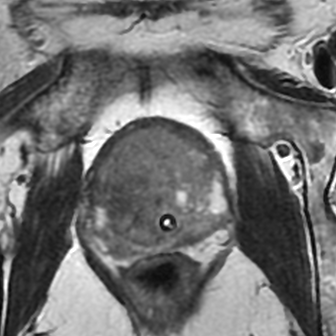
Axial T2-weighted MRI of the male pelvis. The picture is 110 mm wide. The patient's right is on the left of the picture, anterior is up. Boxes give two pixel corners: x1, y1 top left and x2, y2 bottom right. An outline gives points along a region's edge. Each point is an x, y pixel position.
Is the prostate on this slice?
Yes.
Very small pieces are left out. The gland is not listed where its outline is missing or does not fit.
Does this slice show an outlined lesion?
Yes, two separate areas.
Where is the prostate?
Outline 152,117 190,126 209,142 227,181 228,212 193,247 113,256 91,228 97,156 117,133.
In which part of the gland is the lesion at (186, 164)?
In the left anterior gland.
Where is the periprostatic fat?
Outline 164,82 191,84 226,113 239,133 242,199 236,210 229,183 208,143 196,131 167,118 153,118 118,134 88,161 87,172 74,177 76,136 88,118 117,94.
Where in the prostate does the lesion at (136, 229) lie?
In the right posterior gland.